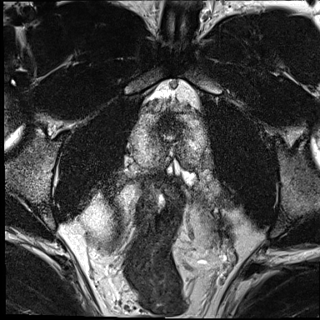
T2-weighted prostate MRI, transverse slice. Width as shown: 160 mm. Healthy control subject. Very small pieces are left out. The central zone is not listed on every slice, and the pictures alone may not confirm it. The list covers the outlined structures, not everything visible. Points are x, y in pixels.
{"peripheral zone": "right (146, 150); left (192, 154)", "transition zone (TZ)": "(171, 134)", "anterior fibromuscular stroma (AFMS)": "(167, 116)", "gland size": "37 x 28 mm (transverse x anteroposterior)", "transition zone share": "about 25% of the gland's area", "peripheral zone signal": "hyperintense to the transition zone"}